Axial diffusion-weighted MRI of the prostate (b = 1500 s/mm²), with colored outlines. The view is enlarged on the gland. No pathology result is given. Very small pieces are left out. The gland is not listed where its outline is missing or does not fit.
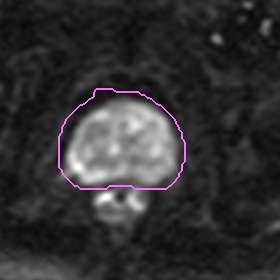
- The magenta line outlines the prostate.